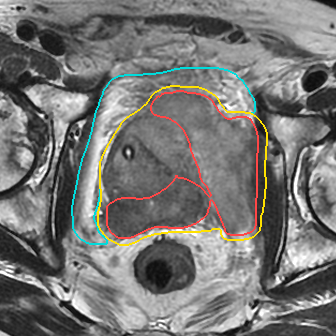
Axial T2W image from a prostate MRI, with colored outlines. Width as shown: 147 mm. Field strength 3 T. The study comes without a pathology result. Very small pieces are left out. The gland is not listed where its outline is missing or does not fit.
- Cyan: the periprostatic adipose tissue.
- Outlined in yellow: the prostate.
- Outlined in red: a lesion in the left side of the gland, crossing the midline.